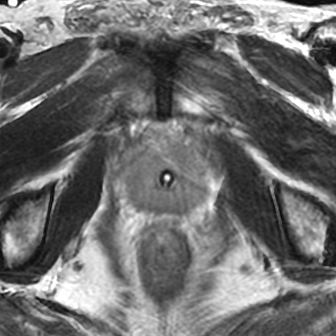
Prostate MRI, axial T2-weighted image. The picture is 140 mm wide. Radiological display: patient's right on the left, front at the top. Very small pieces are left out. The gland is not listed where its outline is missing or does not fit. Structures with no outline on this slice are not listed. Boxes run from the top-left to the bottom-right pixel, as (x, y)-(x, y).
{"prostate gland": "box (114, 123)-(219, 220)", "lesion": "right posterior gland; box (123, 175)-(150, 212); 16 x 11 mm", "gland size": "44 x 40 mm (transverse x anteroposterior)"}